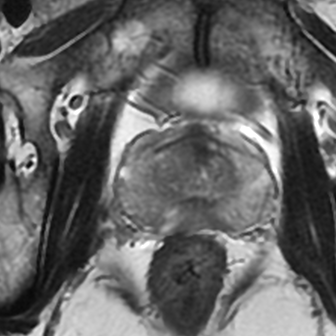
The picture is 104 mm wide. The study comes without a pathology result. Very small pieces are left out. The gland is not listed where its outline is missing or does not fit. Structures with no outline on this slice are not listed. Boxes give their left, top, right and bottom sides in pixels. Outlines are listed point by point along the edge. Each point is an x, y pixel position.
Findings: Prostate MRI, axial T2-weighted image. Position of the prostate gland: box left=117, top=121, right=276, bottom=233. Central gland: box left=146, top=139, right=235, bottom=209. The periprostatic adipose tissue appears in 2 pieces: outline (126, 104) (152, 112) (152, 123) (132, 139) (115, 175) (108, 198) (105, 204) (98, 207) (94, 202) (94, 188) (100, 161) (112, 118); outline (264, 106) (273, 107) (279, 115) (288, 145) (288, 189) (280, 213) (276, 213) (279, 190) (267, 157) (246, 133) (237, 130) (239, 119) (252, 118). It is outlined on both sides of the prostate. The lesion lies in the anterior central gland on both sides of the midline, in 2 parts on this slice: box left=155, top=145, right=194, bottom=181; box left=205, top=151, right=229, bottom=192. Relative to the tissue around it, it is mildly hypointense. The gland measures 49 mm transverse by 35 mm anteroposterior on this slice.